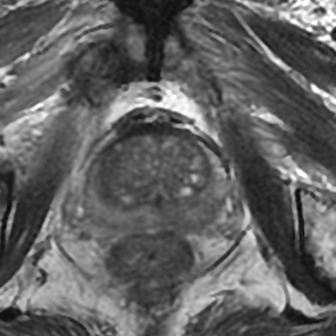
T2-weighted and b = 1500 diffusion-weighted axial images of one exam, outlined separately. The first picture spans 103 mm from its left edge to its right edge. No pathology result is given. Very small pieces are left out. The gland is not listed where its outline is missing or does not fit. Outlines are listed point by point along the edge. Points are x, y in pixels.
T2: lesion at outline 208,192 220,204 219,219 214,226 200,232 178,232 164,222 161,215 163,203 197,197.
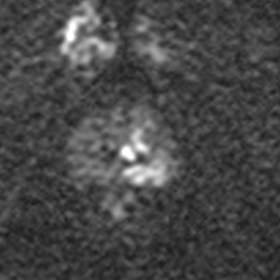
DWI: lesion at outline 145,144 174,152 181,177 173,185 129,185 121,177 125,152.
The lesion outlined on T2 is in the left posterior peripheral zone and measures 18 x 12 mm. The lesion outlined on DWI is in the left posterior gland. It is markedly hyperintense on DWI.